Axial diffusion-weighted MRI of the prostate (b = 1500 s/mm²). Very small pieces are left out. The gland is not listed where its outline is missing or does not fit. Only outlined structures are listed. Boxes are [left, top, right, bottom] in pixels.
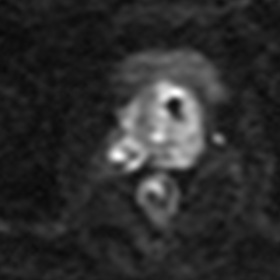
Position of the prostate gland: box [87, 66, 220, 192]. The lesion (right posterior gland): box [101, 115, 157, 178].